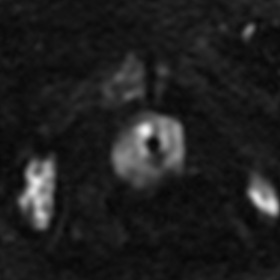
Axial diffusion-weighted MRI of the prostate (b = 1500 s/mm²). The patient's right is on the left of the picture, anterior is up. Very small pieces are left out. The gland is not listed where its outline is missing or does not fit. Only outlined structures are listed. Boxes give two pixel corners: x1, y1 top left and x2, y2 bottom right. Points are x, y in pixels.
Prostate gland: box x1=99 y1=105 x2=191 y2=186. The lesion lies in the anterior gland on both sides of the midline: (141, 128). Relative to the tissue around it, it is markedly hyperintense.